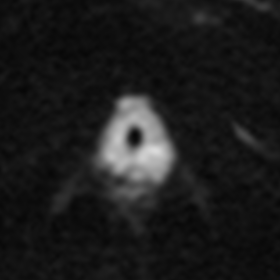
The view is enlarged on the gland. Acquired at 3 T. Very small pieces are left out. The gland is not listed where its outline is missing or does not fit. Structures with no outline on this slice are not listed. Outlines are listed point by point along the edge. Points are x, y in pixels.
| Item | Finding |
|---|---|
| Study | DWI of the prostate at b = 1500 s/mm², axial slice |
| Prostate | outline 130,88 145,93 171,129 175,170 162,194 114,182 94,158 106,116 |
| Lesion | left posterior gland, crossing the midline; outline 154,139 163,141 163,171 159,178 119,179 114,175 113,164 118,158 132,147; about 25% of the gland's cross-section |